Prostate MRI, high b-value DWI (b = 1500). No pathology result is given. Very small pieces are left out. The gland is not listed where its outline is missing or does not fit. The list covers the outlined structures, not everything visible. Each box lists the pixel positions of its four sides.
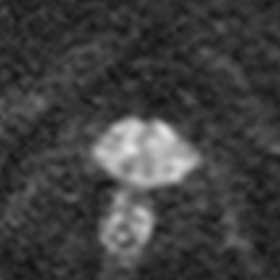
Position of the prostate: box left=87, top=107, right=208, bottom=185. This slice has no outlined lesion.